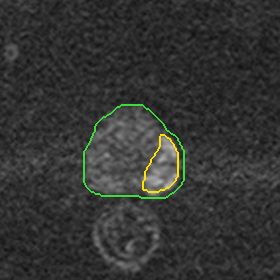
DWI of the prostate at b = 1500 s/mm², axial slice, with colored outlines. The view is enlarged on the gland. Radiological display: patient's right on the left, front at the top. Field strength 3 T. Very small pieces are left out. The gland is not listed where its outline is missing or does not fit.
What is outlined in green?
The prostate gland.
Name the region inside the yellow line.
A lesion in the left posterior gland.
Relative to the tissue around it, the lesion is hyperintense.